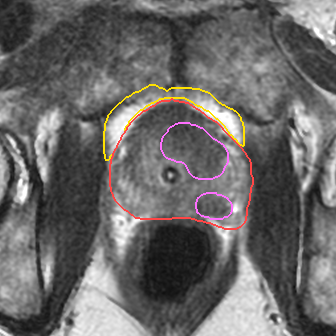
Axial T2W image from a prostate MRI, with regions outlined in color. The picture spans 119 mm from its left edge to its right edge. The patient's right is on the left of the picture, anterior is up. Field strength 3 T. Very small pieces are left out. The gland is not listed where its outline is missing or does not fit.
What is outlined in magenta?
A lesion in the left side of the gland, crossing the midline, in 2 parts on this slice.
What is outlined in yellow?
The periprostatic adipose tissue.
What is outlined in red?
The prostate.
This slice is at the mid-gland. Relative to the tissue around it, the lesion is mildly hypointense. The gland measures 50 mm transverse by 45 mm anteroposterior on this slice.